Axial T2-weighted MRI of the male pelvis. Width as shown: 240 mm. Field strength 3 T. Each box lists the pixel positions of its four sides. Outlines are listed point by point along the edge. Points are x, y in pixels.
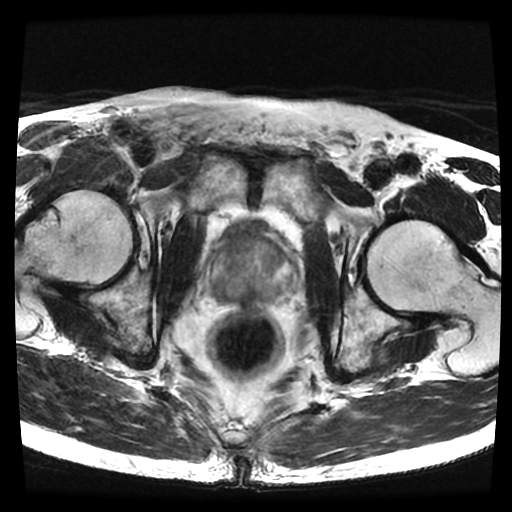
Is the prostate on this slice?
Yes.
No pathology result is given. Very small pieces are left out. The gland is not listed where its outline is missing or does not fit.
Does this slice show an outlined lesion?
Yes, two separate areas.
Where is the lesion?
(225, 276); (271, 259).
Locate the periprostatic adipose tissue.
(219, 216).
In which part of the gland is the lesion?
In the gland on both sides of the midline, in 2 parts on this slice.
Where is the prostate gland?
(250, 261).
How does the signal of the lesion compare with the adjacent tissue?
Mildly hypointense.